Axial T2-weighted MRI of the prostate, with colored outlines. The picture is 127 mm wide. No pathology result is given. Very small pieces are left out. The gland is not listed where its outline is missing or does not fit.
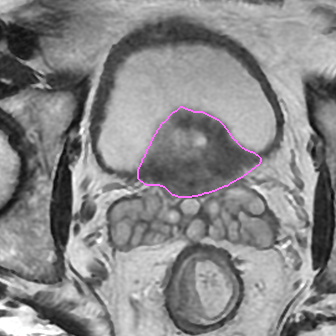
Outlined in magenta: the prostate.
The slice passes through the prostate at the base. On this slice the prostate is 45 mm wide and 33 mm front to back.